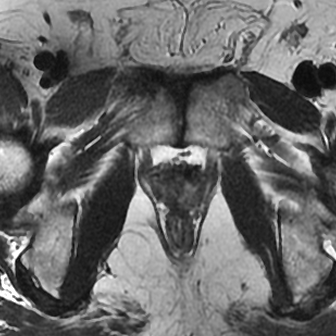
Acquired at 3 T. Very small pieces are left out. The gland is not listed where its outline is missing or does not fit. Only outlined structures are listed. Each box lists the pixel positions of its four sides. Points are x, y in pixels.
T2-weighted prostate MRI, transverse slice. Position of the prostate: box left=150, top=161, right=209, bottom=214. The periprostatic fat is at (148, 151). It is outlined anterior to and on both sides of the prostate. The lesion lies in the left side of the gland, crossing the midline: box left=163, top=164, right=204, bottom=210. It takes up about 45% of the gland's cross-section.